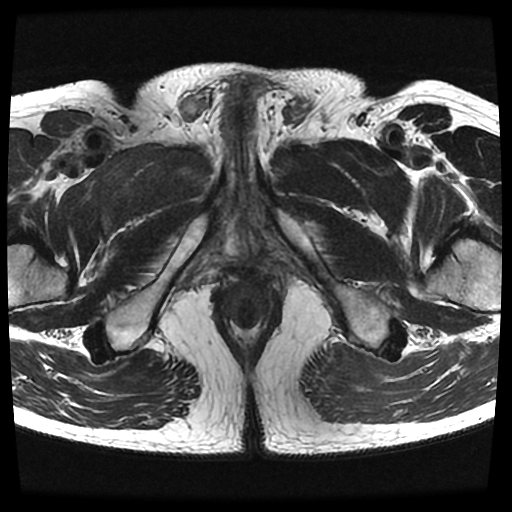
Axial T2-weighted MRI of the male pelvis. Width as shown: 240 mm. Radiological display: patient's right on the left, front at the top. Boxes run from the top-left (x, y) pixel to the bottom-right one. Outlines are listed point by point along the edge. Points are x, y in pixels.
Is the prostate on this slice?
No. The slice is inferior to the prostate apex.